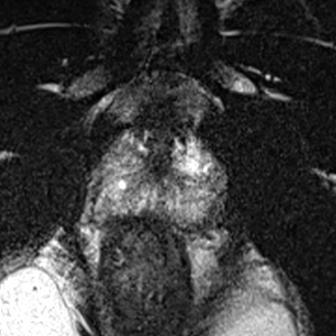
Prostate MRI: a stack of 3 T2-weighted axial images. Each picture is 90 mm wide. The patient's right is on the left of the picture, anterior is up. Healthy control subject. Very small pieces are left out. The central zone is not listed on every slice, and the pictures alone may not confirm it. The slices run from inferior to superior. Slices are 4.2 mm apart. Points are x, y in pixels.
Picture 1. Transition zone: (161, 164).
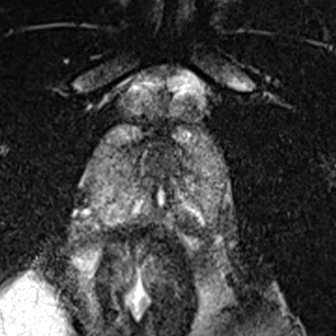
Picture 2. The transition zone is at (161, 165).
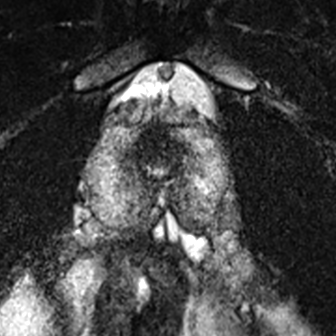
Picture 3. The transition zone is at (162, 166).
Summary: Largest cross-section: about 37 x 29 mm (transverse x anteroposterior). About 20% of the outlined gland is transition zone.